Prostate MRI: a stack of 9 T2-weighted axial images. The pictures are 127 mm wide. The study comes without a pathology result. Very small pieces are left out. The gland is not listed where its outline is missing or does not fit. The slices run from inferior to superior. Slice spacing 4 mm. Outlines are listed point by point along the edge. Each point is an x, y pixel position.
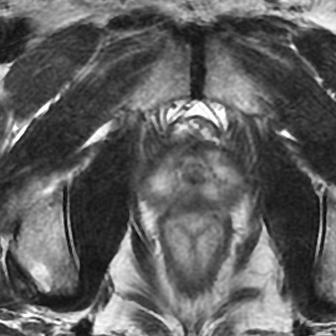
Picture 1, apex. Periprostatic adipose tissue: outline 190,98 224,102 229,132 218,140 181,136 176,127 163,134 153,120 157,111 171,102. The lesion is in the posterior gland on both sides of the midline, at outline 239,182 243,184 243,196 219,209 173,212 159,205 160,197 182,190 196,191 205,197 212,198 226,187.
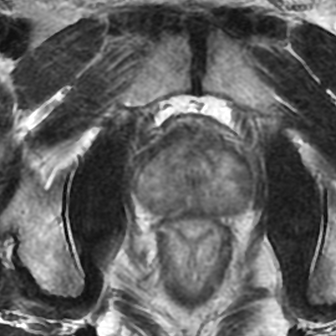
Picture 2, mid-gland. Periprostatic adipose tissue: outline 173,89 190,89 196,93 231,97 244,113 245,133 239,134 210,115 196,113 175,114 153,125 151,123 153,102 161,94. The lesion is in the posterior gland on both sides of the midline, in 2 parts on this slice, at outline 158,195 171,199 186,195 189,206 168,217 151,216 146,211 147,202; outline 231,166 247,166 254,171 258,185 252,202 238,202 233,187 225,179 225,170.
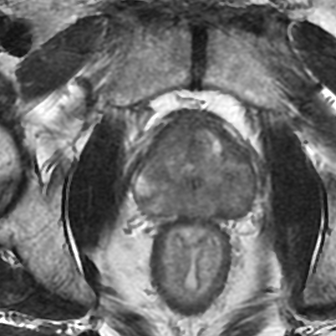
Picture 3, mid-gland. Periprostatic adipose tissue: outline 168,89 220,89 239,98 263,137 264,156 222,118 205,110 182,109 162,120 144,155 122,176 123,137 131,118 147,100. The lesion (left posterior gland, crossing the midline): outline 231,153 249,154 253,164 253,202 244,212 230,216 197,216 158,212 147,207 151,197 182,194 194,189.
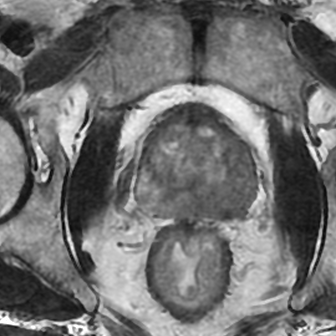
Picture 4, mid-gland. The periprostatic adipose tissue is at outline 162,83 221,84 267,108 274,159 274,207 268,218 238,227 154,228 126,216 130,162 112,186 119,130 127,109, with a gap at outline 178,101 209,104 254,148 260,190 244,218 165,221 132,203 146,131 159,111. The lesion (left posterior gland, crossing the midline): outline 226,135 238,138 256,162 257,191 245,211 230,218 157,216 152,206 159,200 222,178.
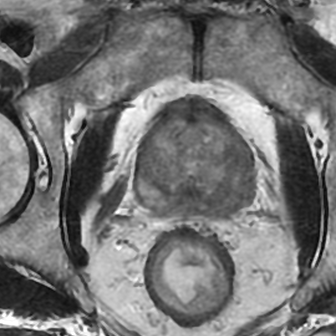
Picture 5, mid-gland. Position of the periprostatic adipose tissue: outline 169,75 234,79 271,110 290,236 261,225 230,248 179,228 148,252 107,243 122,183 105,198 97,220 98,254 88,256 82,247 83,213 108,169 117,120 143,89, with a gap at outline 188,92 228,117 256,160 254,203 222,221 152,216 133,196 133,160 153,117. The lesion lies in the left posterior gland, crossing the midline: outline 230,133 239,138 253,163 254,193 244,207 218,217 165,215 152,210 162,197 205,194 222,176 223,139.
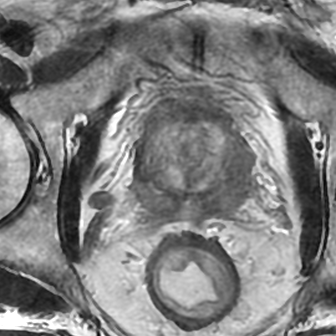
Picture 6, mid-gland. Periprostatic adipose tissue: outline 203,75 234,75 259,80 266,86 285,122 300,229 249,231 232,225 229,217 246,207 253,190 255,152 222,109 195,100 170,99 149,116 132,169 132,186 139,202 157,214 163,225 99,251 98,238 108,216 105,212 93,223 83,250 76,235 77,203 90,177 97,145 123,93 137,82 174,82. The lesion lies in the left side of the gland: outline 225,134 236,135 253,154 249,190 244,200 233,208 202,215 208,199 225,182.
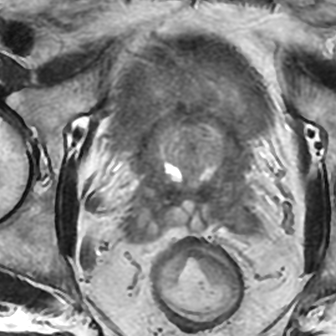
Picture 7, base. The lesion is in the left posterior gland, at outline 234,139 241,139 248,148 250,164 243,181 237,187 227,190 220,181 220,174 228,159 231,143.
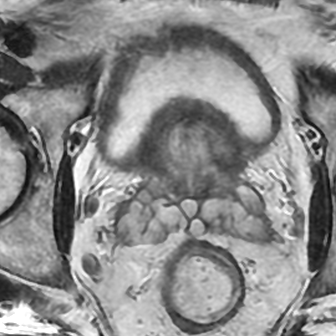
Picture 8, base. Position of the prostate: outline 180,96 216,106 254,146 246,168 206,195 184,196 137,163 137,140 151,116 165,99.
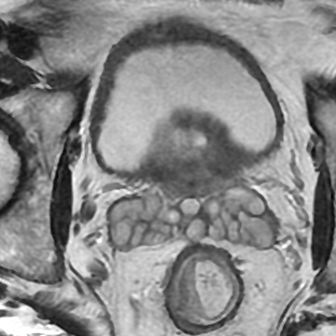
Picture 9, base. The prostate is at outline 180,107 219,121 260,164 198,196 178,197 162,186 145,185 138,179 142,159 162,124.
- Prostate: 47 mm transverse, 45 mm anteroposterior, 36 mm craniocaudal; outlined volume about 49 mL.
- The lesion is in the left posterior gland, crossing the midline, apex to base, on pictures 1 to 7, about 10 mL; mildly hypointense to the adjacent tissue on picture 4.
- The outlined periprostatic adipose tissue has a volume of about 27 mL, 0.6 times that of the gland.